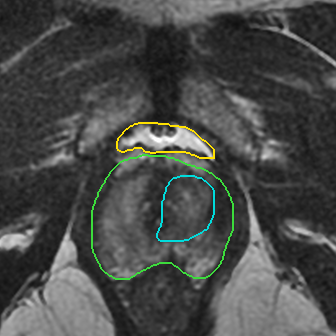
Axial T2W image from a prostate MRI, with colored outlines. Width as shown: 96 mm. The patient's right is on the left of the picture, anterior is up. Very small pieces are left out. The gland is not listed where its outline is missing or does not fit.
- Outlined in yellow: the periprostatic adipose tissue.
- Outlined in green: the prostate gland.
- Cyan: a lesion in the left side of the gland.
On this slice the prostate is 40 mm wide and 35 mm front to back.